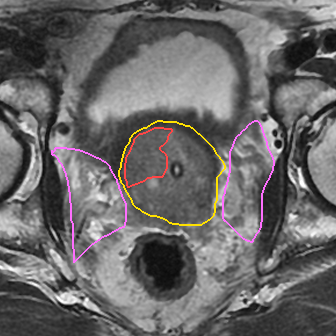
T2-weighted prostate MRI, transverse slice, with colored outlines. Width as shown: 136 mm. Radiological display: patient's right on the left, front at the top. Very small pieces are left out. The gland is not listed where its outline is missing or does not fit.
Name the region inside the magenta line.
The periprostatic fat.
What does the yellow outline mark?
The prostate gland.
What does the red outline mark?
A lesion in the right anterior gland.
Level: base. The gland measures 42 mm transverse by 41 mm anteroposterior on this slice.